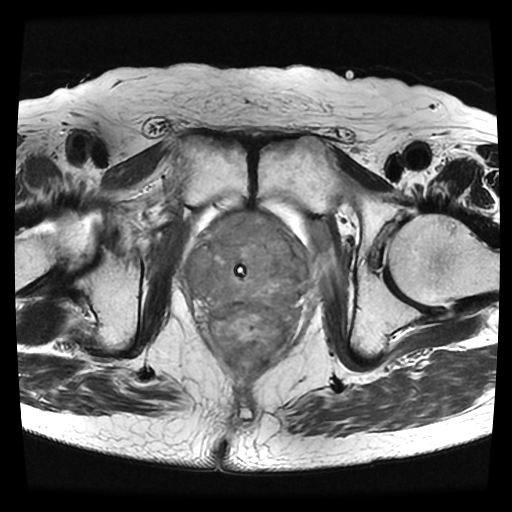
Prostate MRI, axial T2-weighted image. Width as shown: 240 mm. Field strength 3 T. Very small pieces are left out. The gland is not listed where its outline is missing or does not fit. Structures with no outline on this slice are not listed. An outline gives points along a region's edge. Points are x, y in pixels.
- Level: mid-gland.
- Prostate: outline 249,203 278,213 309,245 318,266 316,288 283,317 255,311 209,321 193,308 182,288 179,268 184,253 213,219.
- Periprostatic fat, in 2 parts: outline 234,192 240,196 239,205 216,216 194,238 185,242 186,233 195,215 214,199; outline 279,194 288,195 303,211 319,248 317,254 312,254 308,246 281,217 261,205 263,199. It is outlined anterior to and on both sides of the prostate. Fat-to-gland area ratio on this slice: about 0.2.
- The lesion (gland on both sides of the midline, in 2 parts on this slice): outline 201,243 208,243 215,251 210,272 215,289 207,300 199,300 191,292 185,276 187,257; outline 247,209 283,224 308,251 310,278 305,294 297,294 286,278 270,273 269,258 261,246 222,244 215,238 216,227 223,218. It takes up about 40% of the gland's cross-section. It is mildly hypointense to the adjacent prostate tissue.
- On this slice the prostate is 64 mm wide and 54 mm front to back.